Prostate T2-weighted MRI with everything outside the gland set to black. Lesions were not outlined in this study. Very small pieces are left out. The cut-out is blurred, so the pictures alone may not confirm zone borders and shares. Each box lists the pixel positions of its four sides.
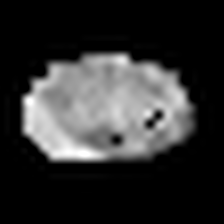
Picture 1. Position of the central gland: box left=48, top=54, right=163, bottom=143.
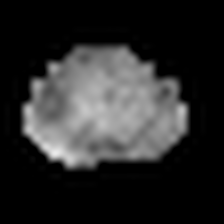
Picture 2. The central gland is at box left=48, top=46, right=171, bottom=144.
About 60% of the outlined gland is central gland.